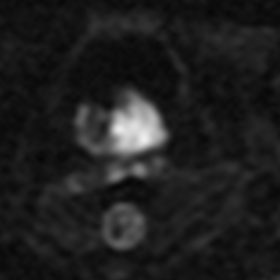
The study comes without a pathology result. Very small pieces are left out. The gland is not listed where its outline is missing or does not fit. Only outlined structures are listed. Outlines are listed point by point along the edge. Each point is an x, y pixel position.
- DWI of the prostate at b = 2000 s/mm², axial slice.
- The prostate gland is at outline 128,83 171,88 183,104 187,127 171,176 144,189 110,189 71,153 67,116 81,98 99,98.
- The lesion lies in the left side of the gland, crossing the midline: outline 124,94 148,94 163,103 169,115 164,151 117,155 104,142 101,122. It takes up about 35% of the gland's cross-section. It is markedly hyperintense to the adjacent prostate tissue.